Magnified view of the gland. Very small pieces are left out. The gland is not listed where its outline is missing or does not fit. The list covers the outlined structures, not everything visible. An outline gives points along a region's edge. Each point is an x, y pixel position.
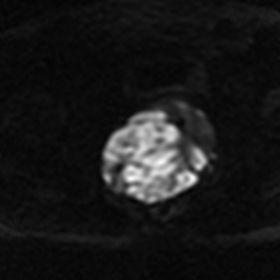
Axial diffusion-weighted MRI of the prostate (b = 2000 s/mm²). Prostate: outline (135, 99) (183, 99) (211, 109) (223, 144) (223, 176) (215, 188) (160, 213) (135, 213) (114, 206) (97, 189) (93, 181) (93, 151) (100, 130) (124, 113). The lesion (gland on both sides of the midline): outline (140, 106) (167, 111) (202, 139) (209, 151) (209, 176) (202, 190) (180, 202) (142, 204) (131, 202) (104, 186) (97, 170) (104, 138) (114, 123). It takes up about 70% of the gland's cross-section.